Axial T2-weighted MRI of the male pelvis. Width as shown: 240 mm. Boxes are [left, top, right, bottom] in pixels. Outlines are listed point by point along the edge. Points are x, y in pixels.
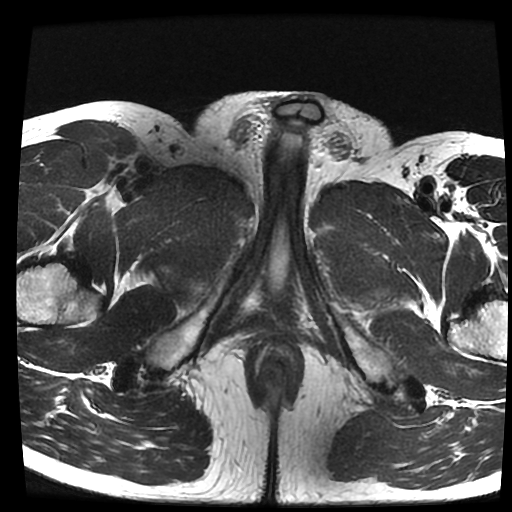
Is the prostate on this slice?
No. The slice is inferior to the prostate apex.